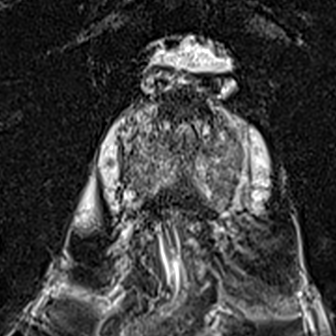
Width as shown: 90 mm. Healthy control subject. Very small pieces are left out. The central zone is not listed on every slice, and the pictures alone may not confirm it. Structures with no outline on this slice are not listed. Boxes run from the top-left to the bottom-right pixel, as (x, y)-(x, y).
Axial T2-weighted MRI of the prostate. Peripheral zone: right part box (122, 108)-(176, 196); left part box (187, 109)-(242, 211). Transition zone (TZ): box (150, 118)-(215, 164). Anterior fibromuscular stroma: box (158, 97)-(213, 120).